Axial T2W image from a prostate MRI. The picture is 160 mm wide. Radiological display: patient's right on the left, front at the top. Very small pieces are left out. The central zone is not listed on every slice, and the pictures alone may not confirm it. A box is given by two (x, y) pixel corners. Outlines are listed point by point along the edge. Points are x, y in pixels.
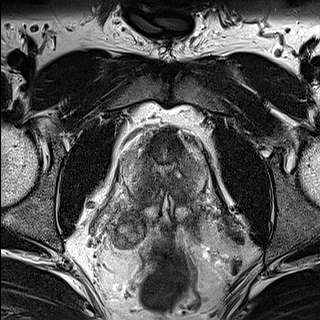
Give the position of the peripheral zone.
Box (126, 135)-(149, 193); outline (190, 136) (194, 141) (206, 169) (206, 182) (201, 186) (198, 186) (196, 181) (184, 170) (190, 158) (190, 153) (183, 145) (182, 138) (187, 138).
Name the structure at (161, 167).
The transition zone.
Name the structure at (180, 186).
The central zone (CZ).